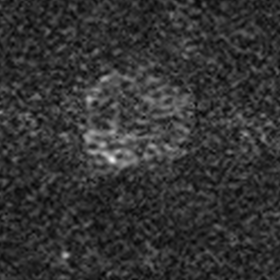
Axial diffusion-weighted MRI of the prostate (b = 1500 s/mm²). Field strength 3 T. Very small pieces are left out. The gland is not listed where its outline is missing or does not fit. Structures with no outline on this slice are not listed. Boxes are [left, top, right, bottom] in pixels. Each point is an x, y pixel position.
Position of the prostate gland: box [71, 68, 197, 172]. The lesion lies in the right posterior gland: (105, 146). It is markedly hyperintense to the adjacent prostate tissue.